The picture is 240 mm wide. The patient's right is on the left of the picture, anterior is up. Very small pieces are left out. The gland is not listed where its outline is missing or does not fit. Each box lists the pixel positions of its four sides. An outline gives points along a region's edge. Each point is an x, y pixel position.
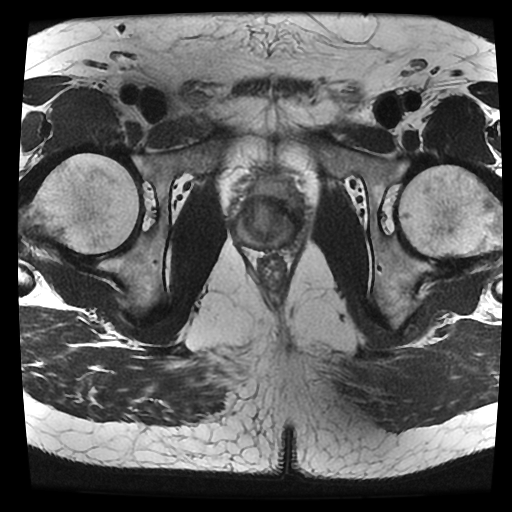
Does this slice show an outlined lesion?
Yes, one.
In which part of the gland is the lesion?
In the left side of the gland.
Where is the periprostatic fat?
Outline (240, 135) (266, 142) (287, 140) (312, 144) (325, 172) (320, 206) (316, 207) (307, 189) (297, 179) (281, 170) (271, 169) (248, 178) (222, 213) (219, 191) (224, 162) (231, 143).
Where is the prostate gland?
Box left=228, top=173, right=313, bottom=253.
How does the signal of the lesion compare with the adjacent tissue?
Hypointense.
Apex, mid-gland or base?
Mid-gland.
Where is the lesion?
Box left=285, top=202, right=308, bottom=236.